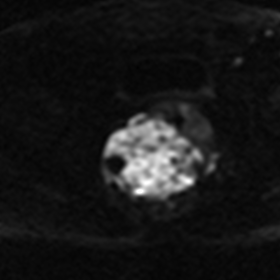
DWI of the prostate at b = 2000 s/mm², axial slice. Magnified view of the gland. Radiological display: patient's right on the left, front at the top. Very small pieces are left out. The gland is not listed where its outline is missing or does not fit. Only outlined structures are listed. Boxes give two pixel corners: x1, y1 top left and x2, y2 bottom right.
{"prostate gland": "box x1=97 y1=97 x2=221 y2=206", "lesion": "gland on both sides of the midline; box x1=102 y1=111 x2=207 y2=195; about 60% of the gland's cross-section"}